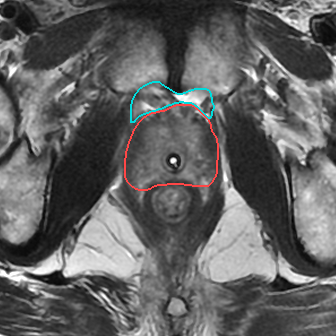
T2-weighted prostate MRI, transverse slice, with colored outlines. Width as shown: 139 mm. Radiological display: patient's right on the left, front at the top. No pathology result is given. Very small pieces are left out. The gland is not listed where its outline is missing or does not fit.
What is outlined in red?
The prostate.
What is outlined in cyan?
The periprostatic adipose tissue.
Level: apex.